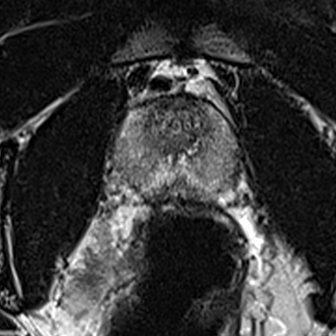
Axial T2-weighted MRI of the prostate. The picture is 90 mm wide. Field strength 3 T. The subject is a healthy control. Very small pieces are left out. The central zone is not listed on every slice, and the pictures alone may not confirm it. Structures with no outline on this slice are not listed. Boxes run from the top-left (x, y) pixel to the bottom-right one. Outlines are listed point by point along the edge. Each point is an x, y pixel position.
Peripheral zone (PZ): outline 203,102 219,112 240,142 238,166 223,189 219,193 210,192 186,169 171,170 161,180 153,181 142,193 132,188 120,173 114,158 118,133 126,117 135,108 149,103 150,111 146,117 148,138 166,162 178,162 204,151 213,135 212,119 202,107. Transition zone: box (146, 108) to (210, 162). The anterior fibromuscular stroma is at box (156, 98) to (202, 110). On this slice the prostate is 34 mm wide and 28 mm front to back. The peripheral zone has higher T2 signal than the transition zone.